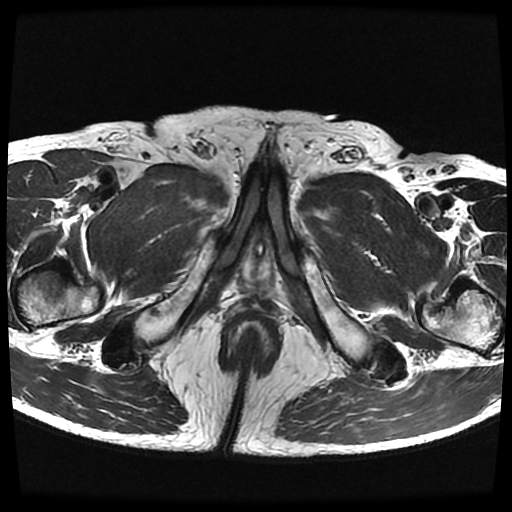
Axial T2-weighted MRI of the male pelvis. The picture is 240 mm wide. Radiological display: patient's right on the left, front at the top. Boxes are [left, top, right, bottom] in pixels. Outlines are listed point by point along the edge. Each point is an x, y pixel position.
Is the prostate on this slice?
No. The slice lies below the apex of the gland.